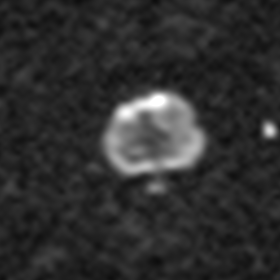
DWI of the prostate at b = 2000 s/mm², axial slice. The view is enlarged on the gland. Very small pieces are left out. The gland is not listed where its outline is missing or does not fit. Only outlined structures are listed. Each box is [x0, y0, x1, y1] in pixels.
- The prostate gland is at box [95, 76, 209, 181].
- The lesion (anterior gland on both sides of the midline): box [104, 85, 182, 133]. It occupies about 25% of the gland on this slice. It is hyperintense to the adjacent prostate tissue.